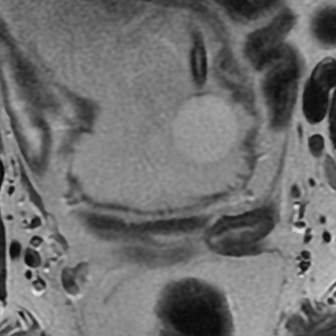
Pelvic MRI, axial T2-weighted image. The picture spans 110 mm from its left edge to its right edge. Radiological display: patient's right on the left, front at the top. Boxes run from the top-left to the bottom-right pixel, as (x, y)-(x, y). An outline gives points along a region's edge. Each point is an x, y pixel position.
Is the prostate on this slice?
No. The slice is superior to the prostate base.